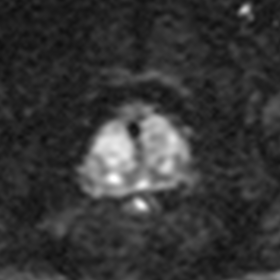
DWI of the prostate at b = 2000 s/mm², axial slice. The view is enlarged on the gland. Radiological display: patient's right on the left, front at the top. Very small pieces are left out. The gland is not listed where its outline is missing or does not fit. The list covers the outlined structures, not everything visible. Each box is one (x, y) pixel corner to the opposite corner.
{"prostate gland": "box (66, 101) to (206, 209)", "lesion": "none outlined"}